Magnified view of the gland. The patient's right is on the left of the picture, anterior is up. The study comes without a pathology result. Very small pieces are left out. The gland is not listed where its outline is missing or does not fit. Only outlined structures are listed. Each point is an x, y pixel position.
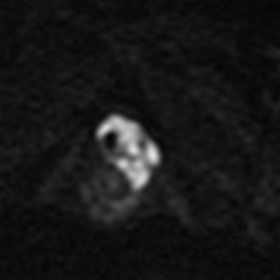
Findings: DWI of the prostate at b = 1500 s/mm², axial slice. The lesion is in the prostate region, across the midline, at (124, 138).